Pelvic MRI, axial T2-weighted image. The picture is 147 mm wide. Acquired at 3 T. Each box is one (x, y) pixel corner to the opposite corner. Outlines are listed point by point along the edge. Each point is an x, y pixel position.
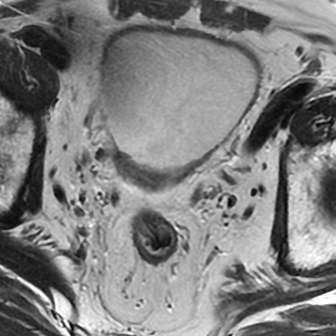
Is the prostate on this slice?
The prostate is not on this slice. The slice lies above the base of the gland.